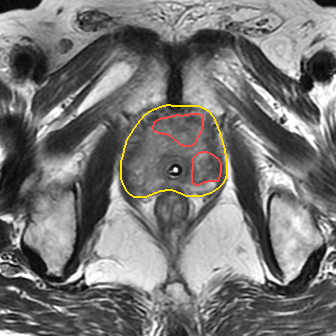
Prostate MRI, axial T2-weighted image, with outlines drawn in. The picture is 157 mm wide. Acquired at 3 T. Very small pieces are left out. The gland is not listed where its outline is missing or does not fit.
Outlines: Outlined in yellow: the prostate. Outlined in red: a lesion in the left anterior gland, crossing the midline and a lesion in the left posterior gland.
Level: apex.